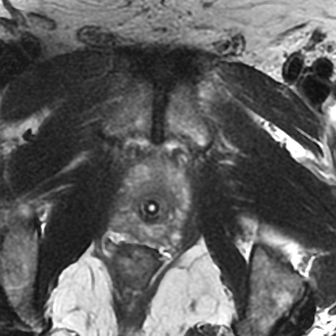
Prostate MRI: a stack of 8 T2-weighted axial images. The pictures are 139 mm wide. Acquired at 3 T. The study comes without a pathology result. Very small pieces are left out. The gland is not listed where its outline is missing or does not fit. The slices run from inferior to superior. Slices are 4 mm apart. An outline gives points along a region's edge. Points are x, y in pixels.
Picture 1, apex. Periprostatic adipose tissue: outline 148,130 160,139 169,136 178,136 184,139 196,155 195,163 192,166 182,164 174,154 163,147 138,149 132,152 122,150 122,141 127,135 133,132.
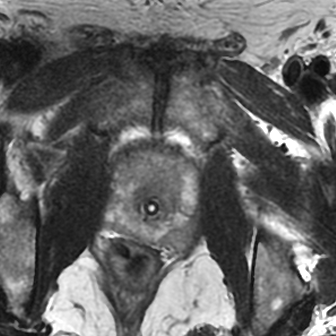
Picture 2, apex. Periprostatic adipose tissue: outline 151,115 164,128 178,122 190,125 199,135 206,153 206,162 192,152 170,141 159,138 130,138 113,149 108,148 122,124 135,118. The lesion is in the right anterior gland, at outline 140,146 154,151 154,174 143,187 122,184 117,180 120,156 128,149.
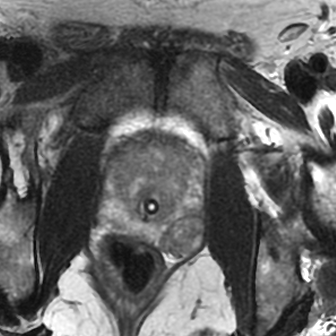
Picture 3, mid-gland. Periprostatic adipose tissue: outline 142,98 149,99 160,112 185,112 208,131 209,150 205,151 188,137 154,124 138,123 120,129 111,136 104,135 106,119 112,112. The lesion lies in the right anterior central gland: outline 142,129 156,135 151,146 154,169 131,184 115,186 109,179 112,155 120,140.
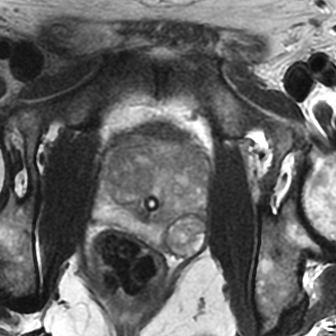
Picture 4, mid-gland. Position of the periprostatic adipose tissue: outline 129,86 143,88 159,98 177,92 199,94 206,103 215,126 216,146 171,120 157,116 120,123 107,131 98,132 107,102. The lesion is in the right anterior central gland, at outline 119,132 136,132 150,137 149,146 136,149 138,159 154,171 153,188 148,194 137,195 124,190 108,176 114,137.
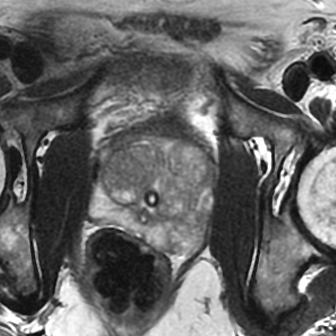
Picture 5, mid-gland. Periprostatic adipose tissue: outline 100,80 129,81 166,93 181,90 213,93 223,111 220,160 201,130 172,111 116,119 91,144 86,111. The lesion (right anterior central gland): outline 123,130 142,135 142,142 133,146 133,153 148,171 143,188 125,185 110,169 112,139.
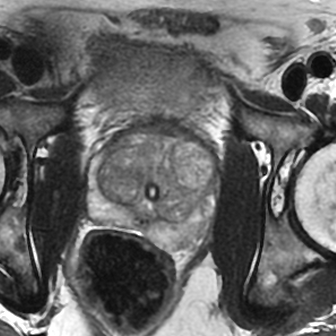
Picture 6, mid-gland. Periprostatic adipose tissue: right part outline 89,86 93,87 113,130 102,135 93,144 88,152 85,165 81,167 81,144 76,124 76,108 82,91; left part outline 227,93 233,95 236,130 222,162 215,140 199,119.
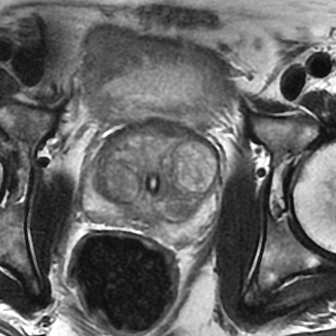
Picture 7. The periprostatic adipose tissue lies on both sides: on the right at outline 77,96 86,100 103,127 89,140 82,156 76,221 60,241 61,198 55,142 64,111; on the left at outline 234,102 240,102 246,109 253,162 243,183 227,200 231,159 211,127 227,114.
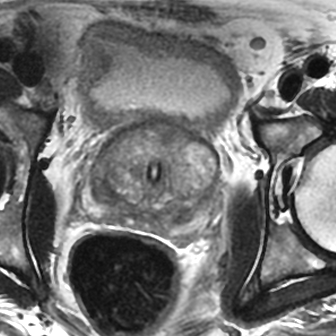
Picture 8. Periprostatic adipose tissue: right part outline 70,87 76,88 86,109 105,129 92,137 79,153 71,186 79,220 53,244 58,193 42,162 42,147 47,128; left part outline 238,101 250,107 266,158 251,199 222,237 232,166 218,135.
Largest cross-section: about 62 x 53 mm (transverse x anteroposterior). The lesion is in the right anterior gland, apex to mid-gland, on pictures 2 to 5, about 4.5 mL; mildly hypointense to the adjacent tissue on picture 4. The outlined periprostatic adipose tissue has a volume of about 20 mL, 0.3 times that of the gland.